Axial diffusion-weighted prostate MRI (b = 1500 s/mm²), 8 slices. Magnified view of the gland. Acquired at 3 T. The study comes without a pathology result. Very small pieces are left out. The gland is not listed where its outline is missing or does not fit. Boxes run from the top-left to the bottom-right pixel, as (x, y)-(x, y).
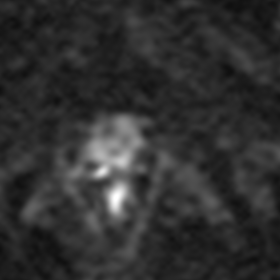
Picture 1. Prostate: box (71, 97)-(155, 181).
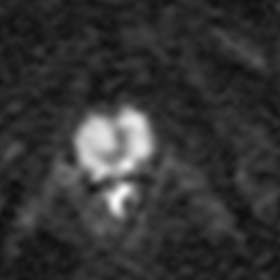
Picture 2. Position of the prostate: box (63, 101)-(159, 185). Lesion 1 is in the gland on both sides of the midline, at box (79, 113)-(151, 165).
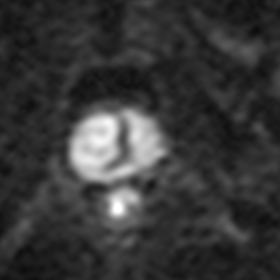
Picture 3. Position of the prostate: box (59, 97)-(171, 193). Lesion 1 is in the right side of the gland, crossing the midline, at box (83, 109)-(123, 165).
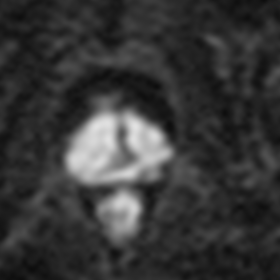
Picture 4. Position of the prostate: box (59, 105)-(186, 197).
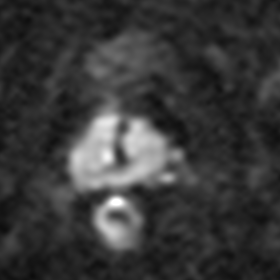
Picture 5. Prostate: box (55, 101)-(195, 209).
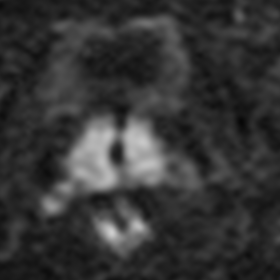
Picture 6. Prostate: box (55, 109)-(179, 205).
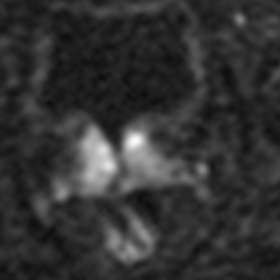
Picture 7. Lesion 2 lies in the prostate region, across the midline: box (79, 117)-(155, 193).
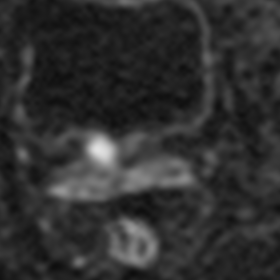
Picture 8. Lesion 2 lies in the prostate region, right of the midline: box (71, 125)-(119, 177).
- The gland's cross-section is largest on picture 5.
- Lesion 1 is in the gland on both sides of the midline, on pictures 2 to 3, largest on picture 2; markedly hyperintense to the adjacent tissue on picture 2.
- Lesion 2: prostate region, mostly right of the midline, outlined on pictures 7 to 8, largest on picture 7.